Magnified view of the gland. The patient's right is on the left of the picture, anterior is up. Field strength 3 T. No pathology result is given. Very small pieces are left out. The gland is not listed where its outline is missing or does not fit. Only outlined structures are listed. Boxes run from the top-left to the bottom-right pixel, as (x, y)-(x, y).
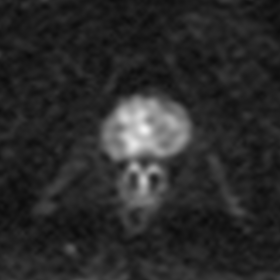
Findings: Axial diffusion-weighted MRI of the prostate (b = 1500 s/mm²). Prostate: box (89, 88)-(195, 173). The lesion (right side of the gland, crossing the midline): box (113, 122)-(164, 159). It is hyperintense to the adjacent prostate tissue.